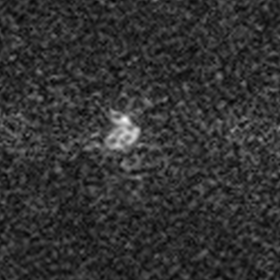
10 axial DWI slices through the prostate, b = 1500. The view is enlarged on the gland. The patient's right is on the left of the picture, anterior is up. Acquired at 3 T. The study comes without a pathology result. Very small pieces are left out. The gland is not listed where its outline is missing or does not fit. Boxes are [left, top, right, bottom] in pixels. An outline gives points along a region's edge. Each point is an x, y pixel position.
Picture 1. The lesion is in the prostate region, mostly right of the midline, at box [105, 107, 145, 159].
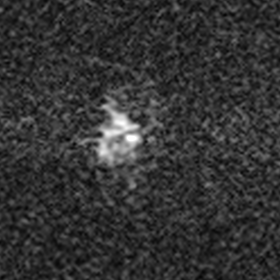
Picture 2. The lesion is in the prostate region, mostly right of the midline, at box [93, 100, 145, 168].
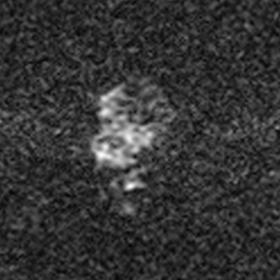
Picture 3. The prostate gland is at box [82, 71, 177, 177]. The lesion is in the right side of the gland, crossing the midline, at box [89, 82, 159, 170].
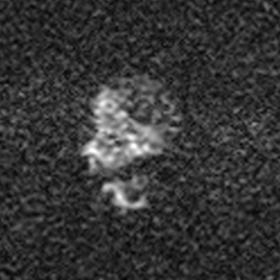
Picture 4. Position of the prostate gland: box [75, 73, 184, 177]. The lesion is in the right side of the gland, crossing the midline, at box [82, 87, 177, 172].
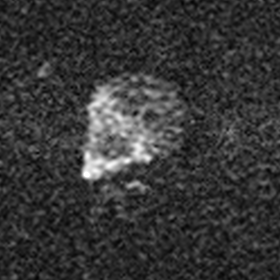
Picture 5. Position of the prostate gland: box [78, 66, 191, 188]. The lesion (right side of the gland, crossing the midline): box [81, 85, 161, 183].
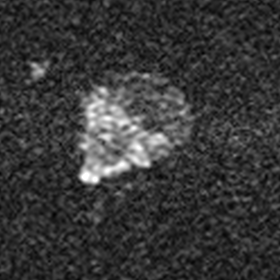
Picture 6. Prostate gland: box [73, 71, 204, 193]. The lesion is in the right side of the gland, crossing the midline, at box [78, 87, 175, 186].
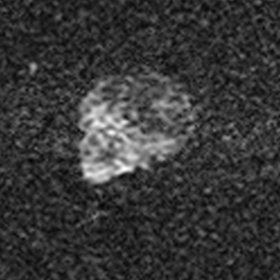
Picture 7. Prostate gland: box [73, 63, 204, 188]. The lesion (right side of the gland, crossing the midline): outline 105,82 110,82 107,90 110,99 135,122 174,136 177,147 159,159 138,163 94,184 85,179 80,167 80,103 85,95.
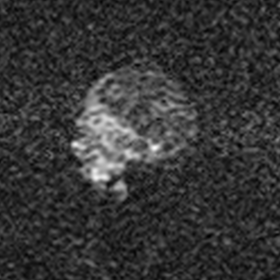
Picture 8. The prostate gland is at box [64, 55, 202, 190]. The lesion is in the right posterior gland, at box [71, 87, 161, 185].
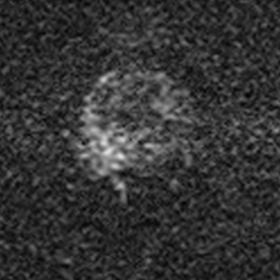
Picture 9. Prostate gland: box [75, 66, 197, 189]. The lesion (right posterior gland): box [78, 107, 143, 177].
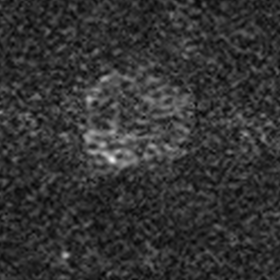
Picture 10. Prostate gland: box [71, 68, 197, 172]. The lesion is in the right posterior gland, at box [76, 127, 136, 168].
The lesion is in the right side of the gland, crossing the midline, on pictures 1 to 10; markedly hyperintense to the adjacent tissue on picture 6.